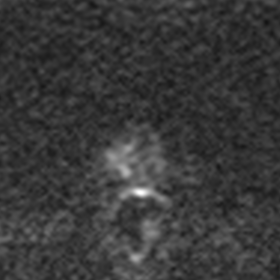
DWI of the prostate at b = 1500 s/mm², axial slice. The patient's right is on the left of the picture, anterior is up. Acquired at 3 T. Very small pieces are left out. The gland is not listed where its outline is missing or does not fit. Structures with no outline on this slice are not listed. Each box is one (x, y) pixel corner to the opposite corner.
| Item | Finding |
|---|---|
| Prostate | box (92, 106) to (196, 210) |
| Lesion | left side of the gland, crossing the midline; box (131, 142) to (181, 198); about 25% of the gland's cross-section; hyperintense to the adjacent tissue |